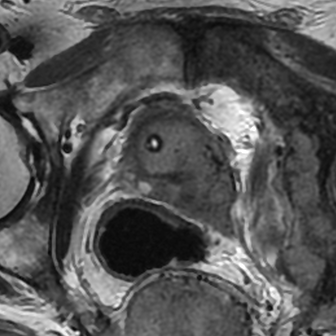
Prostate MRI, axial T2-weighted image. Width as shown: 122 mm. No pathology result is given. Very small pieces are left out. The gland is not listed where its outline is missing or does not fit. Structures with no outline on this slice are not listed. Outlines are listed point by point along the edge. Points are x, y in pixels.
- Prostate gland: outline 152,109 185,112 210,124 229,148 239,183 233,249 149,206 125,182 123,143.
- The periprostatic adipose tissue is at outline 148,82 172,82 182,87 195,83 226,83 243,92 259,113 260,134 254,154 251,210 252,251 237,233 238,184 224,137 211,124 179,105 158,105 131,119 119,149 110,197 78,213 93,138 102,115 125,92. It lies anterior to and on both sides of the gland. In the midline the fat in front of the gland is 8 mm thick.
- The lesion (left side of the gland, crossing the midline): outline 203,133 210,133 219,146 234,184 235,233 229,241 184,210 148,194 153,179 170,170. It measures 39 x 30 mm. It takes up about 45% of the gland's cross-section. Relative to the tissue around it, it is mildly hypointense.
- The gland measures 42 mm transverse by 50 mm anteroposterior on this slice.